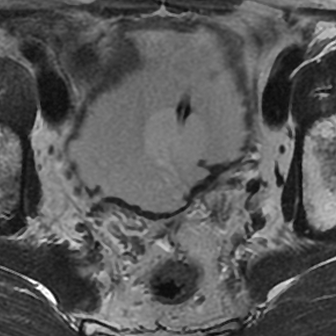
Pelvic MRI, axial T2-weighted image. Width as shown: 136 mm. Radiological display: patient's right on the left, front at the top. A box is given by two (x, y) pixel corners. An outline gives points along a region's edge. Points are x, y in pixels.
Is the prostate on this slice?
This slice does not pass through the prostate. The slice lies above the base of the gland.